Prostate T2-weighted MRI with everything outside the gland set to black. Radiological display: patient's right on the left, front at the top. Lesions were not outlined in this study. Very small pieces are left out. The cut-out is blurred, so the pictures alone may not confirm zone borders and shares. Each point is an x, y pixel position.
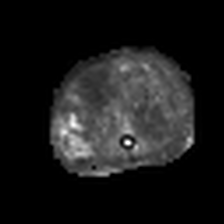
Picture 1. Central gland: (132, 103).
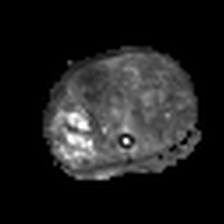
Picture 2. The central gland is at (132, 103).
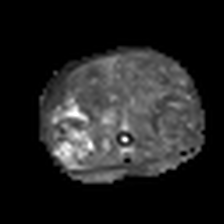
Picture 3. Central gland: (133, 102).
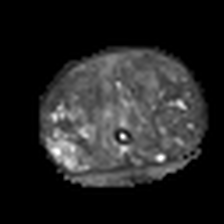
Picture 4. Central gland: (126, 105).
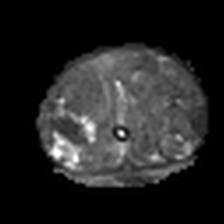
Picture 5. Central gland: (134, 106).
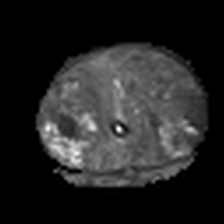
Picture 6. Position of the central gland: (131, 105).
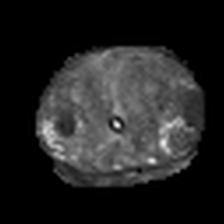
Picture 7. Position of the central gland: (113, 109).
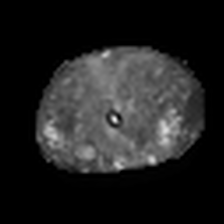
Picture 8. The central gland is at (121, 107).
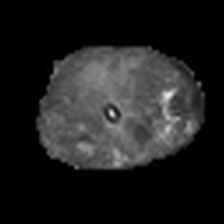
Picture 9. The central gland is at (106, 107).
- About 90% of the outlined gland is central gland.
- About 10% of the outlined gland is peripheral zone.